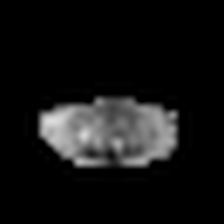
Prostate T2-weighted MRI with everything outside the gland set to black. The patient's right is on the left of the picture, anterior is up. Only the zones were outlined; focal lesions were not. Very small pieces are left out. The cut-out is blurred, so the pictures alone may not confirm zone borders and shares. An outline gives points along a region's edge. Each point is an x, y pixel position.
Picture 1. Peripheral zone (PZ): outline 61,104 78,107 74,117 75,136 82,149 99,160 132,160 147,151 150,135 156,128 151,116 153,105 176,114 177,149 167,159 153,160 145,166 78,166 63,159 40,136 41,113.
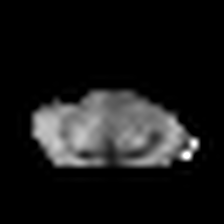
Picture 2. The peripheral zone (PZ) is at outline 56,99 71,106 67,118 68,149 85,153 92,160 132,160 146,152 163,135 167,112 176,114 180,124 197,141 197,150 188,159 174,160 166,166 57,166 41,151 33,135 33,114.
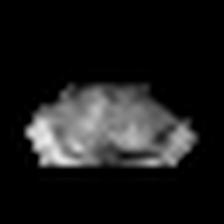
Picture 3. Position of the peripheral zone (PZ): outline 42,105 52,107 54,135 72,160 145,160 163,148 180,118 190,121 197,143 173,166 45,166 26,135 33,114.
- The gland's cross-section is largest on picture 3.
- The central gland accounts for about 60% of the outlined gland volume.
- The peripheral zone accounts for about 40% of the outlined gland volume.